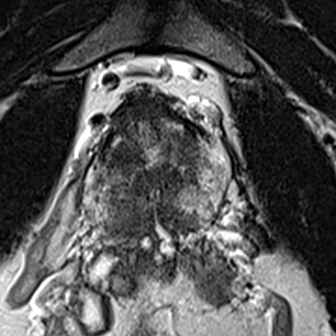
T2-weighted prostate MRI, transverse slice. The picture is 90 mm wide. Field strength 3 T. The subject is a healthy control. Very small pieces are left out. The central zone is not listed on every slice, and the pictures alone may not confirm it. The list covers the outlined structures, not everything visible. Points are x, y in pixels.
The peripheral zone (PZ) is at (104, 198). Transition zone: (150, 143). Central zone: (161, 188). The peripheral zone is hyperintense to the transition zone.